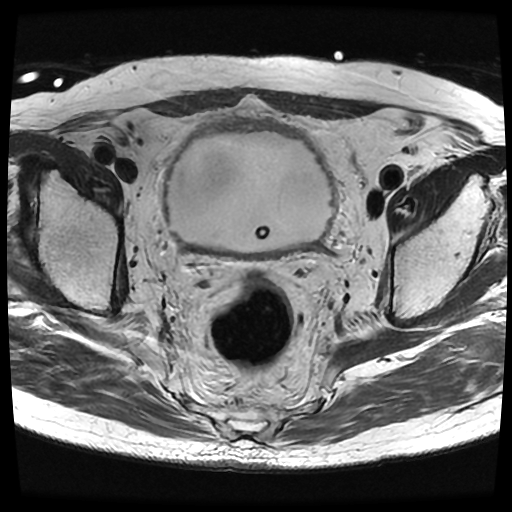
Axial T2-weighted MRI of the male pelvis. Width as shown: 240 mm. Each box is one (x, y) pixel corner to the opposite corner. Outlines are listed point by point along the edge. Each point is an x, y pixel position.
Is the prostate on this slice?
The prostate is not on this slice. The slice is superior to the prostate base.